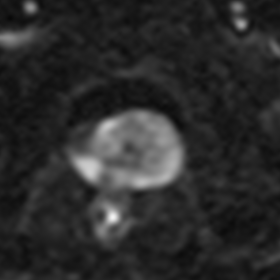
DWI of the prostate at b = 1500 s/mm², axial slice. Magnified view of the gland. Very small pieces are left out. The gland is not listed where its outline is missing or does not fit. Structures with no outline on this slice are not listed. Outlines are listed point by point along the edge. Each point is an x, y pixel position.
Prostate: outline (119, 104) (155, 104) (178, 119) (194, 153) (186, 182) (167, 191) (115, 191) (83, 187) (62, 171) (58, 143) (82, 141) (85, 119). The lesion (right posterior gland): outline (82, 153) (105, 153) (110, 158) (110, 171) (106, 175) (77, 175) (69, 158). It is hyperintense to the adjacent prostate tissue.